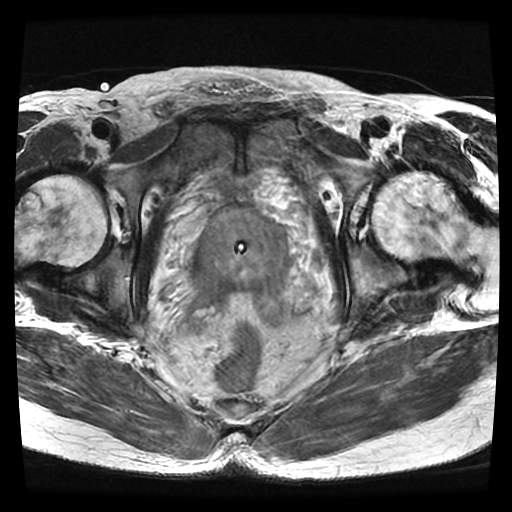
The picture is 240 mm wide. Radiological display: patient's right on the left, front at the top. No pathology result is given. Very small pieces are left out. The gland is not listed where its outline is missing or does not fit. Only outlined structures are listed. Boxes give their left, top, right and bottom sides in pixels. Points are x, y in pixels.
Prostate MRI, axial T2-weighted image. Position of the prostate gland: box left=187, top=203, right=298, bottom=316. The central gland appears in 2 pieces: (253, 246); (228, 274). The periprostatic adipose tissue is at (274, 186). It lies anterior to and on both sides of the gland. In the midline the fat in front of the gland is 10 mm thick. Fat-to-gland area ratio on this slice: about 1.2. The lesion (right posterior gland): (217, 286). Size on this slice: 25 x 20 mm. Relative to the tissue around it, it is mildly hypointense. The central gland makes up about 55% of the gland's cross-section.